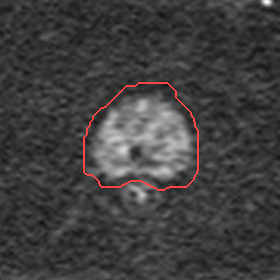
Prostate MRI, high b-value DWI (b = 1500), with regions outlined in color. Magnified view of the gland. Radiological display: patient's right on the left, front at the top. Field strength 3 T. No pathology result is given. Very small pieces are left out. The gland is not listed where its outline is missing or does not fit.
- The red line outlines the prostate.